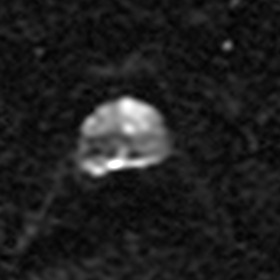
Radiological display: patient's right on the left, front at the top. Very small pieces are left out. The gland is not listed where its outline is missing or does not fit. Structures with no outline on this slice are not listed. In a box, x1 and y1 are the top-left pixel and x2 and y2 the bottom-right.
Findings: DWI of the prostate at b = 1500 s/mm², axial slice. Position of the prostate: box x1=77 y1=92 x2=172 y2=183. The lesion (right side of the gland, crossing the midline, in 2 parts on this slice): box x1=84 y1=102 x2=156 y2=141; box x1=84 y1=148 x2=126 y2=174. It takes up about 45% of the gland's cross-section. Relative to the tissue around it, it is markedly hyperintense.